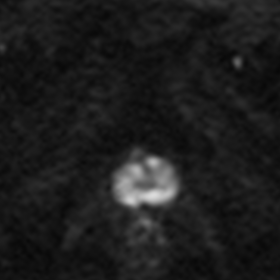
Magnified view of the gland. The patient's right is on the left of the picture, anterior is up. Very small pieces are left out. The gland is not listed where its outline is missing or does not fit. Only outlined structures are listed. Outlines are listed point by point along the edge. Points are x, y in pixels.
- DWI of the prostate at b = 1500 s/mm², axial slice.
- Position of the prostate gland: outline (130, 141) (166, 141) (188, 159) (193, 198) (175, 217) (146, 221) (142, 214) (118, 211) (107, 201) (104, 162) (111, 152).
- The lesion is in the left posterior gland, crossing the midline, at outline (140, 180) (175, 180) (179, 184) (178, 202) (168, 211) (136, 207) (133, 204) (133, 187). It is markedly hyperintense to the adjacent prostate tissue.